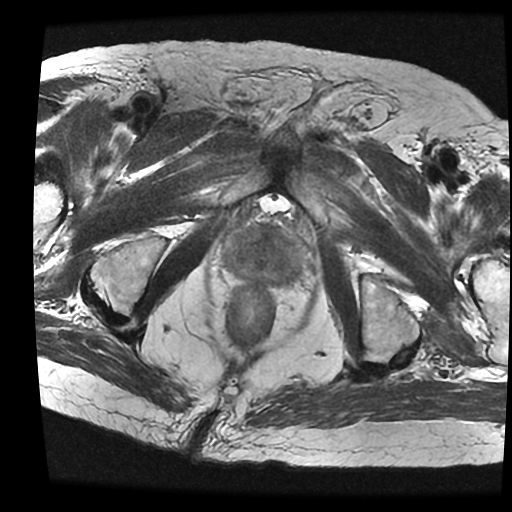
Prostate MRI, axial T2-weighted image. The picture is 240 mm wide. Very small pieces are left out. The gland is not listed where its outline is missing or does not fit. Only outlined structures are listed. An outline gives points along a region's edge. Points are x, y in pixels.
- Position of the prostate gland: outline 268,217 292,230 307,250 306,276 292,290 239,286 218,264 219,247 234,230.
- The central gland is at outline 264,233 270,233 288,256 290,266 285,274 271,276 250,272 238,262 241,244.
- Position of the periprostatic fat: outline 270,192 295,201 306,211 313,226 313,245 292,230 268,218 252,221 224,236 225,230 247,205. It is outlined anterior to the prostate, on both sides of the midline, more on the left. Anterior midline fat thickness: 11 mm.
- No lesion is outlined on this slice.
- About 35% of the gland's area here is central gland.